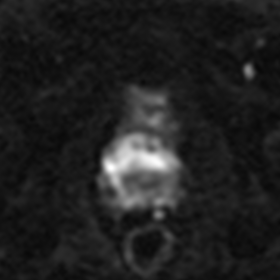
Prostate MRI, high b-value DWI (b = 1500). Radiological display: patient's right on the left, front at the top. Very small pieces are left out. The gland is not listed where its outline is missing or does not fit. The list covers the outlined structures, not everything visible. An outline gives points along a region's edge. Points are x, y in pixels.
Prostate: outline 127,82 166,85 180,100 180,130 196,182 196,196 181,215 109,218 94,200 91,147 117,112 120,91. The lesion is in the gland on both sides of the midline, at outline 118,129 162,132 180,150 183,172 167,178 131,175 119,193 109,193 97,155. It occupies about 35% of the gland on this slice. It is markedly hyperintense to the adjacent prostate tissue.